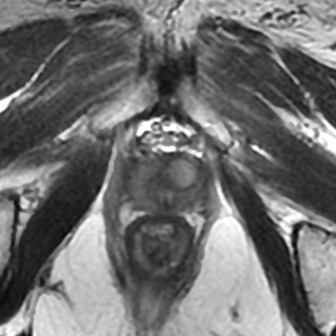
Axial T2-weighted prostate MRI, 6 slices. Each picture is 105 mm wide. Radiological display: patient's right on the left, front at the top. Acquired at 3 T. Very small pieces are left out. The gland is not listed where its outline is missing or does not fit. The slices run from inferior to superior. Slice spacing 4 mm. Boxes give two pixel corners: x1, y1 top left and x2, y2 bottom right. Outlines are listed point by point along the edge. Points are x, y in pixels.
Picture 1, apex. Periprostatic fat: box x1=123 y1=114 x2=210 y2=152.
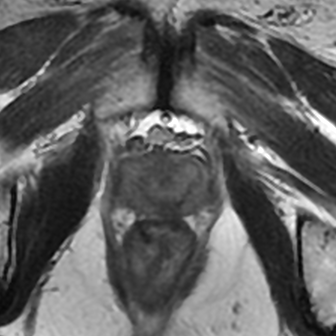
Picture 2, mid-gland. The periprostatic fat is at outline 157,107 190,119 200,120 202,134 183,134 164,125 126,129 128,123 144,117. Lesion 1 lies in the midline posterior peripheral zone: box x1=147 y1=195 x2=184 y2=215.
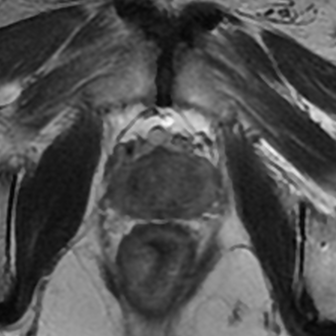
Picture 3, mid-gland. Position of the periprostatic fat: outline 157,107 188,108 202,113 219,137 219,166 204,159 196,144 180,134 155,132 145,141 114,143 114,135 123,125 145,110. Lesion 2 (right anterior gland): box x1=124 y1=144 x2=139 y2=161.
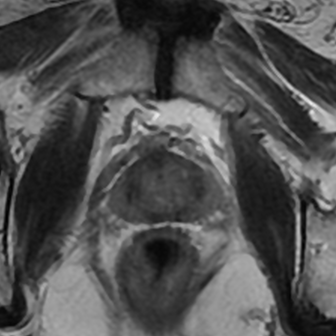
Picture 4, mid-gland. The periprostatic fat is at outline 168,96 206,99 223,110 235,197 190,141 151,137 128,149 114,162 88,200 94,131 102,105 110,99. Lesion 3 lies in the right central gland and peripheral zone: box x1=126 y1=179 x2=141 y2=204.
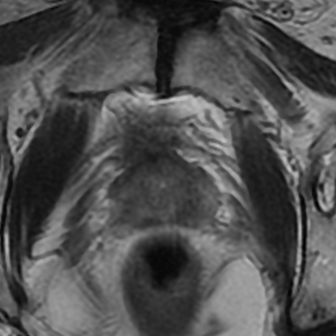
Picture 5, base. Periprostatic fat: outline 127,86 151,95 194,90 208,95 225,112 237,134 262,224 260,237 232,231 228,195 206,164 176,149 140,146 112,165 86,250 54,256 39,253 40,235 100,106 113,90.
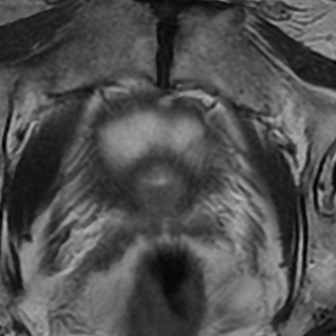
Picture 6, base. The prostate gland is at box x1=126 y1=153 x2=195 y2=217.
The gland measures 38 x 29 x 24 mm (transverse x anteroposterior x craniocaudal), with an outlined volume of about 16 mL. Lesion 1: midline posterior peripheral zone, mid-gland, outlined on picture 2 (12 x 6 mm), about 0.2 mL; mildly hypointense to the adjacent tissue. Lesion 2: right anterior gland, mid-gland, outlined on picture 3 (6 x 5 mm). Lesion 3 is in the right central gland and peripheral zone, mid-gland, on picture 4 (8 x 5 mm), about 0.1 mL; hypointense to the adjacent tissue.